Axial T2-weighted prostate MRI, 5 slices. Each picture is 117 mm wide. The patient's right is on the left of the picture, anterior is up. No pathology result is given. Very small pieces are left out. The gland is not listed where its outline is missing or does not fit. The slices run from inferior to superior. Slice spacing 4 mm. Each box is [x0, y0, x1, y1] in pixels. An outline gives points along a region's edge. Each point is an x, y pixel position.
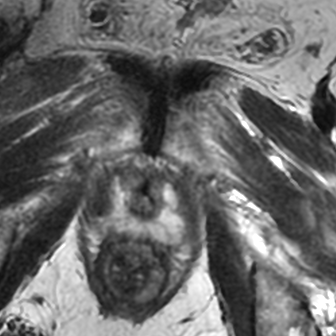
Picture 1, apex. The lesion is in the anterior gland on both sides of the midline, at box [118, 161, 166, 200].
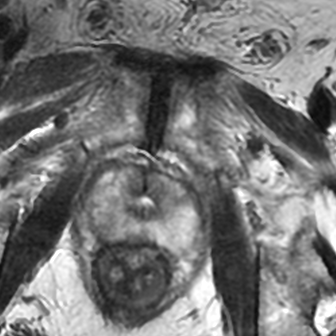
Picture 2, mid-gland. Periprostatic adipose tissue: outline 120,139 129,139 159,148 179,149 193,159 195,173 170,161 161,158 148,158 138,153 121,153 107,156 106,148. The lesion lies in the left anterior central gland, crossing the midline: box [129, 169, 162, 197].
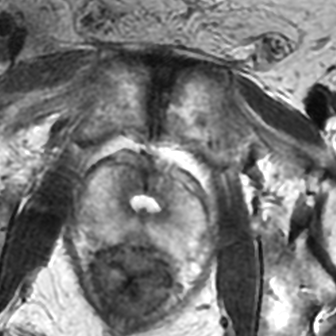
Picture 3, mid-gland. Position of the periprostatic adipose tissue: outline 118,127 136,133 148,141 172,139 184,142 207,157 217,173 217,211 199,179 181,165 140,150 118,149 93,165 78,169 79,159 85,149 95,139. The lesion lies in the left anterior central gland, crossing the midline: box [125, 162, 176, 199].
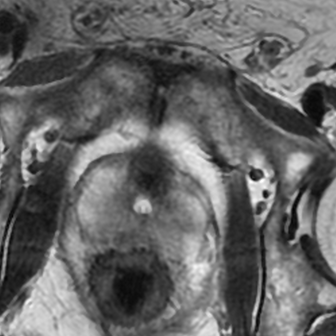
Picture 4, mid-gland. Periprostatic adipose tissue: outline 121,114 141,115 154,123 183,119 210,139 230,178 230,219 224,231 209,191 155,142 140,141 123,153 98,157 64,186 63,169 71,153 97,127. The lesion is in the left anterior central gland, crossing the midline, at box [132, 149, 163, 181].
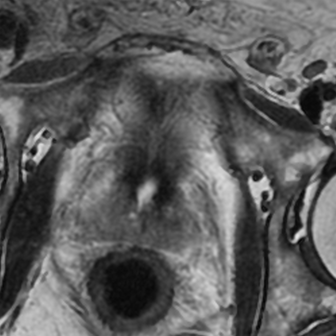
Picture 5. The periprostatic adipose tissue lies on both sides: on the right at outline 125,84 136,84 143,93 143,104 130,132 86,161 70,185 56,195 54,182 63,157 75,142 90,132 100,104; on the left at outline 205,99 217,99 224,110 226,126 221,154 233,172 241,195 243,240 230,284 224,248 218,236 218,198 201,163 191,151 193,107.
Summary: Largest cross-section: about 57 x 44 mm (transverse x anteroposterior). The lesion is in the left anterior central gland, crossing the midline, apex to mid-gland, on pictures 1 to 4, about 2.0 mL; mildly hypointense to the adjacent tissue on picture 1. The outlined periprostatic adipose tissue has a volume of about 8.7 mL, 0.3 times that of the gland.